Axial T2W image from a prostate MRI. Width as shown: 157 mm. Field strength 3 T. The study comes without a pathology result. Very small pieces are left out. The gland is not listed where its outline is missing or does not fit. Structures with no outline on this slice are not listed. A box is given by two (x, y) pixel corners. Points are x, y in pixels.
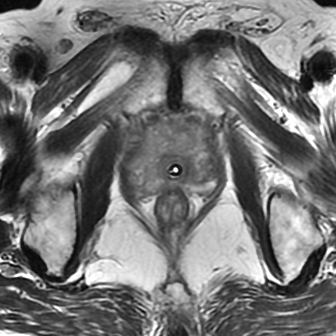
Findings: The slice passes through the prostate at the apex. The prostate is at box (122, 106)-(226, 196). Lesion 1 lies in the left anterior gland, crossing the midline: (185, 129). It measures 25 x 16 mm. Lesion 2 (left posterior gland): (206, 167). It measures 17 x 14 mm. The gland measures 48 mm transverse by 42 mm anteroposterior on this slice.